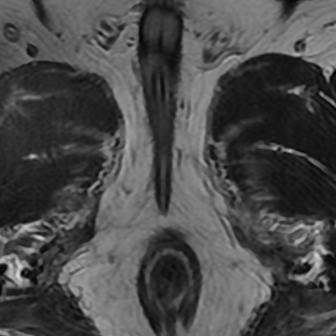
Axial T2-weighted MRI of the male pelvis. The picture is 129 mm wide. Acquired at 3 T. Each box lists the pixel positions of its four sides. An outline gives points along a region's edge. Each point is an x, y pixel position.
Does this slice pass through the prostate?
This slice does not pass through the prostate. The slice is inferior to the prostate apex.